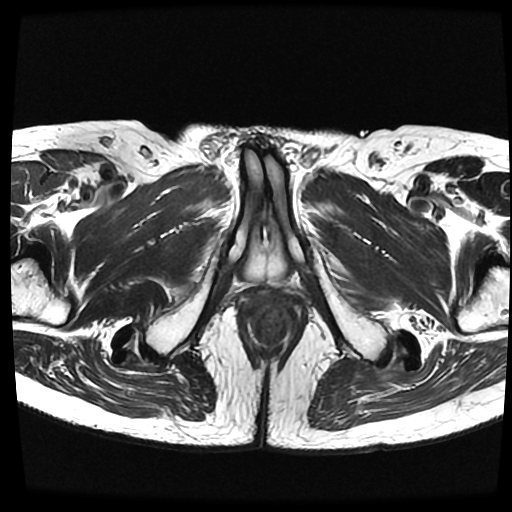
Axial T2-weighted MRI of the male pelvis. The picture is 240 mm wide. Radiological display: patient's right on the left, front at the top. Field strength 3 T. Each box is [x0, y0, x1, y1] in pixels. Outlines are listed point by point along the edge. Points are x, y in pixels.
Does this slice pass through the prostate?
This slice does not pass through the prostate. The slice is inferior to the prostate apex.